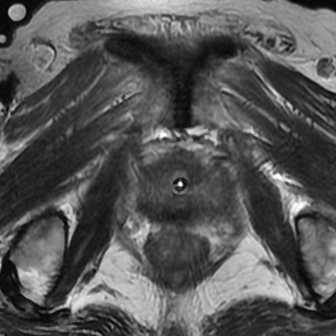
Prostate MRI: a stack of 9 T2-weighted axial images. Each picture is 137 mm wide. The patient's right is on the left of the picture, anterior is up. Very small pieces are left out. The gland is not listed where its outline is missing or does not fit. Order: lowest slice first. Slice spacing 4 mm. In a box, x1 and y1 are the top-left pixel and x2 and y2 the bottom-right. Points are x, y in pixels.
Picture 1, apex. Position of the prostate gland: box x1=117 y1=138 x2=248 y2=236. The lesion (right side of the gland, crossing the midline, in 2 parts on this slice): box x1=137 y1=196 x2=192 y2=223; box x1=146 y1=148 x2=204 y2=184.
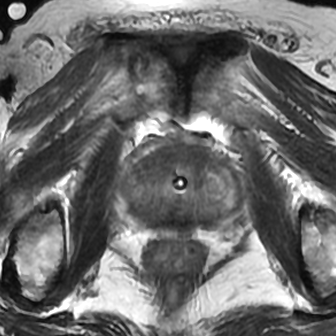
Picture 2, mid-gland. Prostate gland: box x1=115 y1=131 x2=251 y2=234. The lesion (gland on both sides of the midline, in 2 parts on this slice): box x1=131 y1=183 x2=221 y2=227; box x1=150 y1=143 x2=213 y2=172.
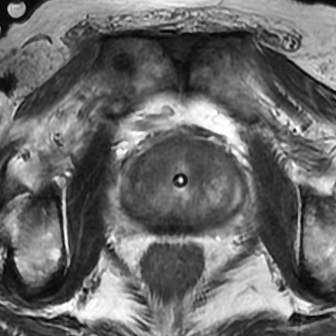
Picture 3, mid-gland. Position of the prostate gland: box x1=119 y1=128 x2=254 y2=239. The lesion is in the right side of the gland, in 2 parts on this slice, at (139, 208); (151, 170).
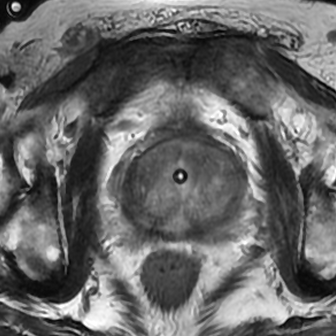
Picture 4, mid-gland. Prostate gland: box x1=108 y1=121 x2=253 y2=242. The lesion (right posterior gland): (135, 193).
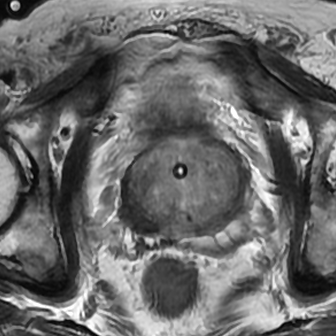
Picture 5, mid-gland. Position of the prostate gland: box x1=113 y1=125 x2=255 y2=245. The lesion lies in the right posterior peripheral zone: (128, 216).
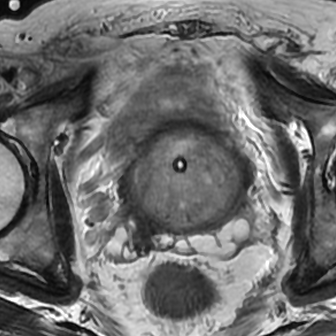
Picture 6, mid-gland. Prostate gland: box x1=117 y1=120 x2=256 y2=260. The lesion lies in the right posterior peripheral zone: (142, 243).
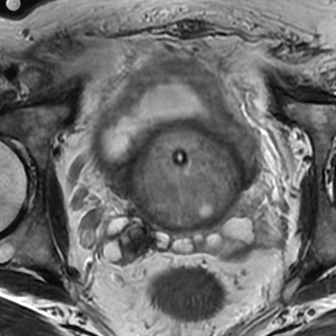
Picture 7, base. Prostate gland, in 2 parts: box x1=123 y1=233 x2=157 y2=257; box x1=128 y1=126 x2=246 y2=234. The lesion is in the right posterior gland, at (137, 245).
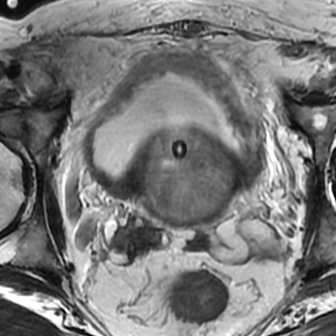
Picture 8, base. The prostate gland is at box x1=111 y1=129 x2=242 y2=261. The lesion is in the right posterior gland, at (134, 240).
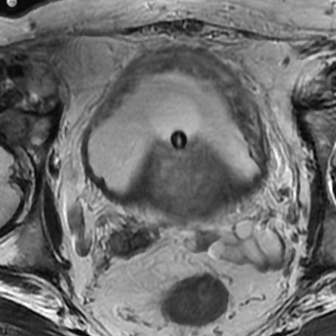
Picture 9. The lesion lies in the prostate region, right of the midline: (126, 243).
Largest cross-section: about 59 x 49 mm (transverse x anteroposterior). The lesion is in the right side of the gland, on pictures 1 to 9, largest on picture 2, about 10 mL; hypointense to the adjacent tissue on picture 2.